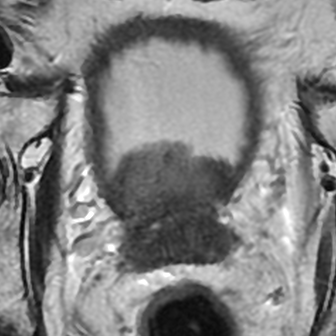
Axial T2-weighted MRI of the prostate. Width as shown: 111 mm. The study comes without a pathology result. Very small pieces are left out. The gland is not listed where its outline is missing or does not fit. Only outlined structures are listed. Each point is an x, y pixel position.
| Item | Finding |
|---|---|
| Lesion | prostate region, across the midline; (167, 238); 44 x 24 mm |